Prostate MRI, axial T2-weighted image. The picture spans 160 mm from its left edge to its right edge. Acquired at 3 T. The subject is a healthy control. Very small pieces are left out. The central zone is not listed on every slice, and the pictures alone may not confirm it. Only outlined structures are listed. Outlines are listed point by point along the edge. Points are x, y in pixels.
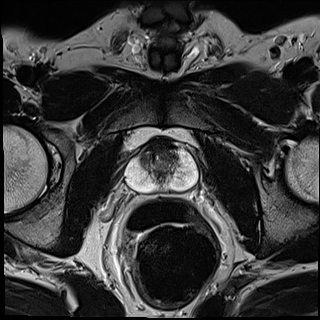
Peripheral zone (PZ): right part outline (139, 155) (142, 165) (157, 182) (157, 187) (150, 193) (138, 193) (125, 183) (127, 166); left part outline (183, 150) (194, 158) (198, 169) (197, 184) (186, 192) (179, 192) (171, 186) (171, 181) (175, 179) (179, 170) (181, 158) (178, 152). The transition zone (TZ) is at outline (156, 150) (169, 150) (179, 154) (179, 170) (172, 181) (157, 183) (144, 168) (141, 162) (142, 154). The central zone (CZ) is at outline (164, 182) (169, 182) (176, 192) (151, 193). The anterior fibromuscular stroma is at outline (155, 143) (167, 143) (177, 146) (179, 150) (169, 151) (166, 149) (159, 149) (156, 151) (146, 151) (145, 148). The peripheral zone is hyperintense to the transition zone.